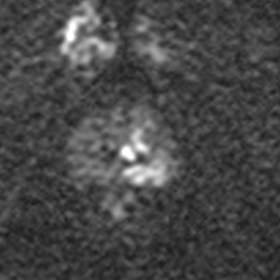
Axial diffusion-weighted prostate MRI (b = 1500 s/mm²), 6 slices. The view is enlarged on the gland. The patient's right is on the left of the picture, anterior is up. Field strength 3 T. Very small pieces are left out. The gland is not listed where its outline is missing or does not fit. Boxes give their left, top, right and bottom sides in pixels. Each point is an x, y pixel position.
Picture 1. The prostate gland is at box left=53, top=96, right=191, bottom=195. The lesion (left posterior gland): (150, 164).
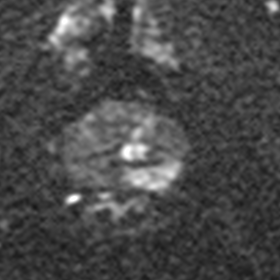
Picture 2. Position of the prostate gland: box left=64, top=99, right=193, bottom=200. The lesion is in the left posterior gland, at (161, 172).
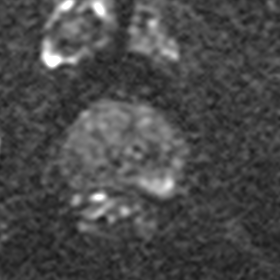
Picture 3. Prostate gland: box left=59, top=96, right=188, bottom=206. The lesion lies in the left posterior gland: (154, 185).
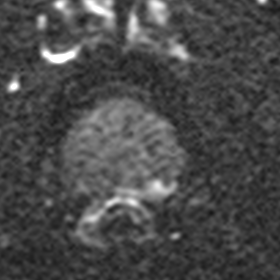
Picture 4. Position of the prostate gland: box left=53, top=96, right=191, bottom=209. The lesion lies in the left posterior gland: (151, 188).
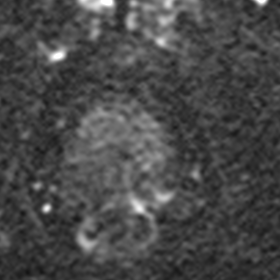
Picture 5. Position of the prostate gland: box left=53, top=91, right=177, bottom=214.
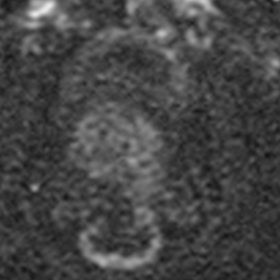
Picture 6. The prostate gland is at box left=67, top=102, right=172, bottom=209.
{"lesion": "left posterior gland; pictures 1 to 4, largest on picture 1; markedly hyperintense to the adjacent tissue on picture 1"}